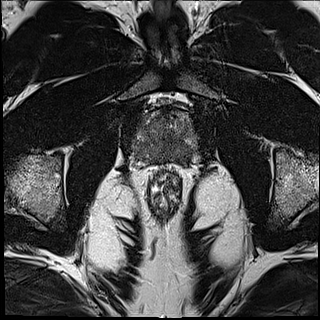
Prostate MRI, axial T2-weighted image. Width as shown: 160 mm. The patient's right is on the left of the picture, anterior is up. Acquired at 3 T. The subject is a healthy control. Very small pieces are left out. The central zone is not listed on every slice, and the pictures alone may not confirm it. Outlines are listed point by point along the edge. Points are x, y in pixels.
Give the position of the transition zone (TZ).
Outline (162, 116) (179, 118) (187, 122) (185, 138) (175, 145) (159, 144) (148, 134) (152, 119).
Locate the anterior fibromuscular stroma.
Outline (163, 110) (171, 110) (175, 112) (175, 113) (177, 116) (174, 115) (173, 115) (171, 116) (170, 115) (160, 115) (159, 116) (153, 116).
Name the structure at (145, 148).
The peripheral zone.